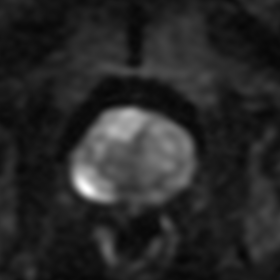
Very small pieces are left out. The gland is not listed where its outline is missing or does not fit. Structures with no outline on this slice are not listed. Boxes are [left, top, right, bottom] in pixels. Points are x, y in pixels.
Prostate MRI, high b-value DWI (b = 1500). The prostate gland is at box [66, 97, 198, 215]. Lesion 1 (right anterior gland, crossing the midline): (128, 129). It is hyperintense to the adjacent prostate tissue. Lesion 2 is in the right posterior gland, at (91, 183). It is markedly hyperintense to the adjacent prostate tissue.